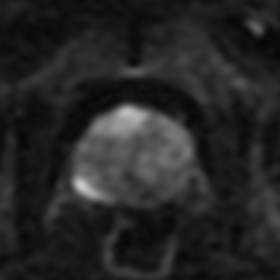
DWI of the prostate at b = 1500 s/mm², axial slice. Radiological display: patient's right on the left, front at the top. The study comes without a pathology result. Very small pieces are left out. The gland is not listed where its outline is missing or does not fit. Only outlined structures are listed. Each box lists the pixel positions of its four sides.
The prostate gland is at box left=66, top=97, right=202, bottom=207. The lesion (right anterior gland, crossing the midline): box left=85, top=105, right=153, bottom=143. It is hyperintense to the adjacent prostate tissue.